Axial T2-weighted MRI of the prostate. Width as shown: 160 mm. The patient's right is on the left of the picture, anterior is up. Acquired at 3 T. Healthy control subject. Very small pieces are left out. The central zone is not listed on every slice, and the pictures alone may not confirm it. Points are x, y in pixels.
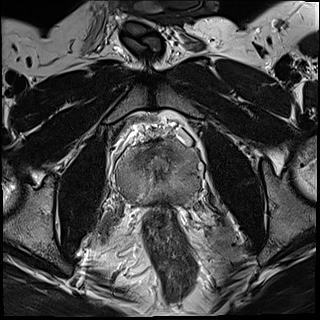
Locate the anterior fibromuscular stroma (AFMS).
(151, 143).
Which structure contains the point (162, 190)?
The central zone (CZ).
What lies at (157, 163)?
The transition zone.
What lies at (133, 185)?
The peripheral zone.